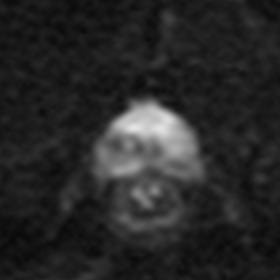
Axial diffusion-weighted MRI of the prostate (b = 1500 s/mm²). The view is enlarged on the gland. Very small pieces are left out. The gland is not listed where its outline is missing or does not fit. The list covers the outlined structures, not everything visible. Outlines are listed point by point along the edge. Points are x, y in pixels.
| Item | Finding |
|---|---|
| Prostate gland | outline (123, 94) (163, 94) (195, 114) (211, 149) (207, 187) (198, 196) (182, 196) (155, 181) (127, 181) (116, 189) (86, 183) (90, 137) |
| Lesion | anterior gland on both sides of the midline; outline (133, 98) (160, 98) (188, 114) (192, 141) (183, 158) (167, 158) (146, 143) (109, 138) (109, 122); about 35% of the gland's cross-section; markedly hyperintense to the adjacent tissue |